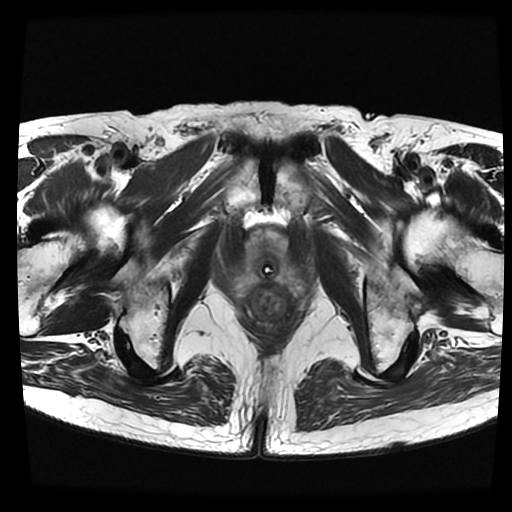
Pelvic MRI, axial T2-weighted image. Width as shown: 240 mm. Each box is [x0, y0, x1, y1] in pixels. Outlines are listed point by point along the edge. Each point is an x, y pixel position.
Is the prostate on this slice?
Yes.
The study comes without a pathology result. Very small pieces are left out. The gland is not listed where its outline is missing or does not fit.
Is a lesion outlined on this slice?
No.
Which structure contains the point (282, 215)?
The periprostatic fat.
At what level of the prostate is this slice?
Apex.
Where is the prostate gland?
(265, 250).